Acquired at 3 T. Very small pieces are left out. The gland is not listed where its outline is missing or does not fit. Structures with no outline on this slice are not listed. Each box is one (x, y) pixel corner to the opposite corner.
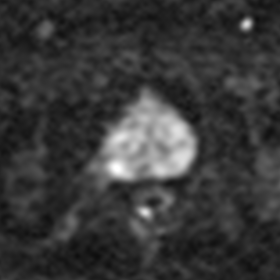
Axial diffusion-weighted MRI of the prostate (b = 1500 s/mm²). The prostate is at box (86, 78) to (208, 186). The lesion is in the right posterior gland, at box (101, 154) to (137, 182).